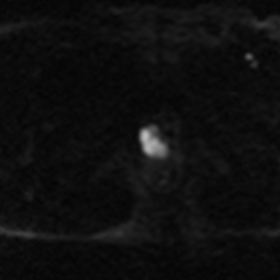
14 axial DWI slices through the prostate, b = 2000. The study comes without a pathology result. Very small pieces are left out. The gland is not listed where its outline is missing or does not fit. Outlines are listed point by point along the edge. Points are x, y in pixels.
Picture 1. The prostate is at outline (149, 106) (171, 106) (181, 118) (184, 145) (179, 159) (170, 167) (143, 160) (135, 148) (137, 116). The lesion is in the right side of the gland, crossing the midline, at outline (147, 122) (153, 123) (167, 139) (170, 149) (169, 162) (151, 157) (142, 150) (139, 142) (139, 128).
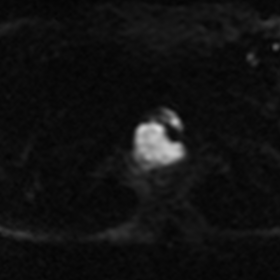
Picture 2. Prostate: outline (163, 94) (185, 97) (200, 114) (200, 147) (195, 159) (176, 171) (138, 176) (125, 159) (123, 139) (139, 112). The lesion is in the gland on both sides of the midline, in 2 parts on this slice, at outline (147, 118) (155, 118) (167, 125) (170, 135) (179, 137) (186, 144) (186, 154) (180, 160) (167, 164) (149, 164) (137, 154) (132, 147) (132, 140) (137, 125); outline (170, 104) (176, 104) (183, 113) (186, 128) (182, 132) (176, 132) (167, 119) (167, 107).
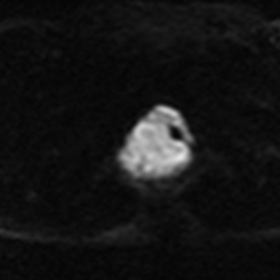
Picture 3. The prostate is at outline (151, 97) (178, 97) (200, 121) (205, 137) (205, 159) (192, 185) (176, 190) (137, 192) (121, 185) (114, 176) (116, 137) (130, 109). The lesion (gland on both sides of the midline): outline (154, 106) (183, 109) (183, 125) (170, 129) (168, 133) (190, 148) (191, 159) (188, 171) (167, 183) (140, 183) (123, 173) (118, 152) (125, 133).
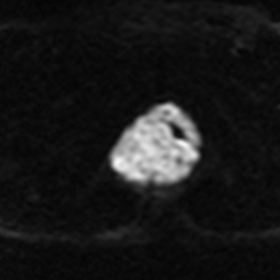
Picture 4. Prostate: outline (156, 92) (183, 92) (202, 113) (212, 135) (209, 169) (197, 183) (176, 192) (148, 195) (119, 190) (104, 173) (104, 145) (128, 111). The lesion is in the gland on both sides of the midline, at outline (161, 99) (176, 99) (183, 104) (181, 117) (174, 122) (174, 131) (190, 139) (200, 151) (197, 171) (169, 183) (151, 185) (135, 185) (114, 176) (109, 171) (109, 149) (114, 139).
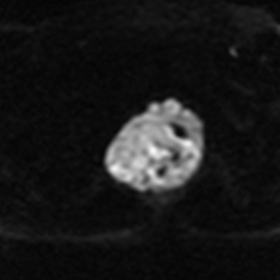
Picture 5. The prostate is at outline (166, 92) (190, 99) (202, 111) (214, 147) (214, 182) (192, 204) (139, 206) (124, 202) (110, 195) (97, 182) (90, 163) (90, 145) (100, 127) (116, 111). The lesion (gland on both sides of the midline): outline (164, 101) (181, 107) (179, 119) (171, 126) (195, 141) (205, 156) (205, 171) (199, 186) (181, 199) (158, 199) (117, 188) (107, 183) (97, 170) (104, 145) (114, 130) (140, 115) (147, 106).
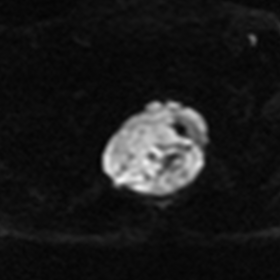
Picture 6. The prostate is at outline (158, 90) (199, 92) (209, 100) (216, 114) (216, 150) (207, 187) (199, 197) (175, 209) (137, 206) (103, 188) (93, 174) (93, 144) (102, 126) (123, 104). The lesion is in the gland on both sides of the midline, at outline (147, 99) (159, 99) (170, 107) (173, 99) (187, 99) (207, 123) (207, 140) (198, 143) (183, 119) (177, 117) (174, 129) (195, 144) (205, 167) (202, 178) (176, 197) (145, 197) (119, 190) (107, 183) (100, 171) (100, 148) (112, 129).
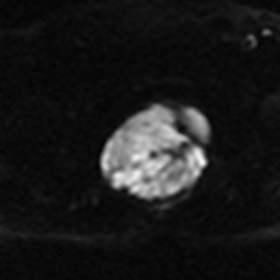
Picture 7. Prostate: outline (133, 97) (183, 97) (206, 104) (216, 116) (221, 128) (219, 166) (207, 196) (197, 206) (138, 209) (117, 202) (95, 185) (90, 175) (93, 141) (116, 111). The lesion lies in the gland on both sides of the midline: outline (144, 101) (166, 106) (174, 114) (179, 130) (207, 149) (209, 169) (195, 192) (168, 202) (143, 202) (119, 192) (97, 173) (97, 152) (107, 134).
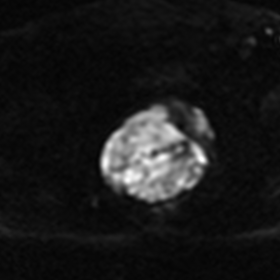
Picture 8. Prostate: outline (142, 94) (181, 94) (197, 99) (214, 114) (226, 137) (226, 166) (221, 180) (201, 202) (181, 213) (150, 216) (112, 211) (104, 205) (90, 168) (88, 142) (95, 128) (123, 102). The lesion (gland on both sides of the midline): outline (151, 101) (169, 102) (172, 128) (202, 144) (211, 153) (214, 173) (194, 195) (180, 202) (137, 206) (116, 197) (100, 176) (97, 140) (119, 118).
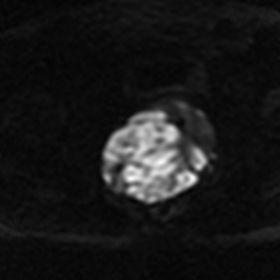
Picture 9. The prostate is at outline (135, 99) (183, 99) (211, 109) (223, 144) (223, 176) (215, 188) (160, 213) (135, 213) (114, 206) (97, 189) (93, 181) (93, 151) (100, 130) (124, 113). The lesion is in the gland on both sides of the midline, at outline (140, 106) (167, 111) (202, 139) (209, 151) (209, 176) (202, 190) (180, 202) (142, 204) (131, 202) (104, 186) (97, 170) (104, 138) (114, 123).
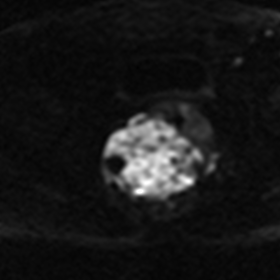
Picture 10. The prostate is at outline (154, 97) (180, 99) (211, 113) (221, 123) (219, 159) (211, 181) (193, 199) (174, 206) (149, 206) (121, 199) (103, 188) (97, 175) (97, 147) (102, 130) (128, 106). The lesion lies in the gland on both sides of the midline: outline (135, 111) (162, 113) (207, 151) (207, 170) (199, 183) (180, 195) (131, 195) (121, 190) (114, 176) (118, 161) (105, 157) (102, 152) (107, 132).
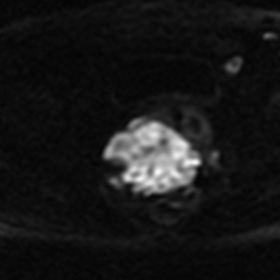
Picture 11. The prostate is at outline (170, 92) (195, 95) (216, 118) (214, 166) (207, 180) (194, 195) (165, 206) (146, 206) (110, 197) (102, 189) (95, 168) (97, 133) (111, 116) (128, 106). The lesion is in the gland on both sides of the midline, at outline (137, 115) (162, 120) (198, 146) (197, 178) (169, 197) (125, 194) (111, 182) (111, 173) (116, 166) (99, 157) (104, 135) (123, 118).
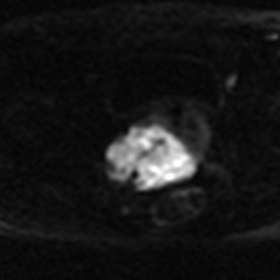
Picture 12. Prostate: outline (142, 108) (185, 108) (199, 113) (214, 128) (214, 152) (209, 169) (197, 185) (170, 195) (136, 195) (121, 192) (107, 180) (102, 171) (104, 142) (125, 116). The lesion lies in the gland on both sides of the midline: outline (135, 122) (176, 127) (200, 151) (199, 172) (171, 190) (135, 190) (130, 180) (117, 181) (109, 173) (109, 146) (117, 134).
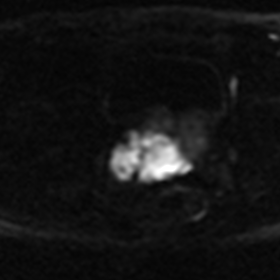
Picture 13. Prostate: outline (144, 111) (194, 113) (209, 125) (209, 155) (198, 173) (166, 188) (143, 190) (131, 190) (111, 177) (104, 168) (104, 147) (109, 137) (126, 120). The lesion lies in the gland on both sides of the midline: outline (131, 126) (165, 129) (196, 158) (196, 169) (179, 179) (114, 177) (106, 164) (108, 144).
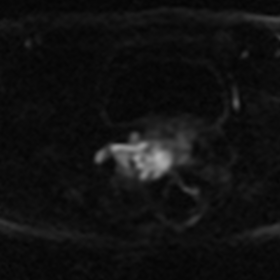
Picture 14. Prostate: outline (177, 111) (197, 111) (207, 119) (207, 131) (195, 166) (179, 185) (169, 190) (140, 190) (128, 185) (110, 167) (86, 164) (86, 148) (91, 141) (138, 120). The lesion lies in the right side of the gland, crossing the midline: outline (126, 139) (153, 139) (169, 150) (173, 163) (165, 186) (140, 183) (132, 173) (132, 166) (122, 157) (93, 159) (100, 146).
Summary: The prostate has its largest area on picture 8. The lesion is in the gland on both sides of the midline, on pictures 1 to 14.